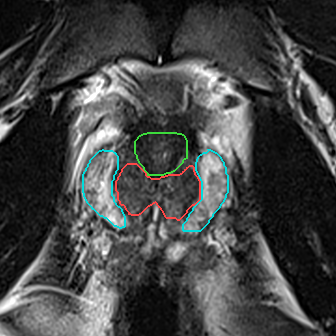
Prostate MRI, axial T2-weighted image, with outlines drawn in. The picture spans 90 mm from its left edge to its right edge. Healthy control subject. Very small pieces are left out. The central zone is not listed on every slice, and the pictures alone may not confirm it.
Red: the central zone (CZ). The cyan line outlines the peripheral zone (PZ). Outlined in green: the transition zone.
The gland measures 40 mm transverse by 27 mm anteroposterior on this slice. The peripheral zone has higher T2 signal than the transition zone.